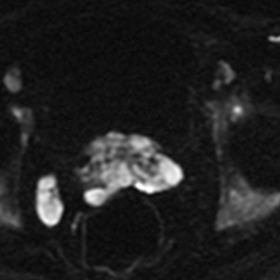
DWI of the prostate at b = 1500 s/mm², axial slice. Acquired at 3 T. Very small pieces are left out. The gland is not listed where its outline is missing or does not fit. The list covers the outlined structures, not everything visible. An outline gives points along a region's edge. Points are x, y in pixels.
Prostate gland: outline 113,130 145,133 171,147 191,166 189,183 179,193 167,199 121,195 101,210 91,210 81,204 70,182 70,165 74,155 87,139. The lesion (gland on both sides of the midline): outline 131,141 148,143 170,156 182,168 182,177 159,193 145,193 128,184 119,184 106,197 83,198 81,184 104,180 114,175 108,169 96,166 96,156 104,150. It occupies about 50% of the gland on this slice.